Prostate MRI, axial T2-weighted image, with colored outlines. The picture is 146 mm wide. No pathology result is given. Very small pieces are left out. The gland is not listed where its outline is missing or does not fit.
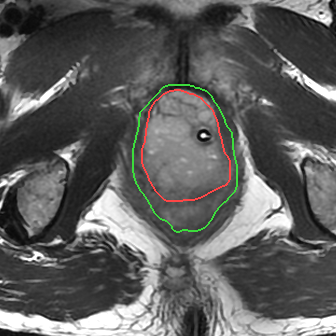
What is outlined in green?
The prostate.
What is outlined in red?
A lesion in the gland on both sides of the midline.
This slice is at the apex.